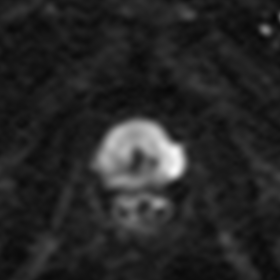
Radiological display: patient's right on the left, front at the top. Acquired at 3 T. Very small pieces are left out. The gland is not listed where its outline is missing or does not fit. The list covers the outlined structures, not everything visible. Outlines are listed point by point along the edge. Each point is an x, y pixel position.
- DWI of the prostate at b = 1500 s/mm², axial slice.
- Prostate: outline (128, 109) (154, 109) (179, 131) (192, 133) (201, 148) (193, 190) (183, 196) (107, 196) (91, 184) (81, 168) (90, 141).
- The lesion lies in the left side of the gland: outline (161, 139) (184, 139) (190, 148) (190, 171) (177, 188) (161, 183) (155, 174). It is hyperintense to the adjacent prostate tissue.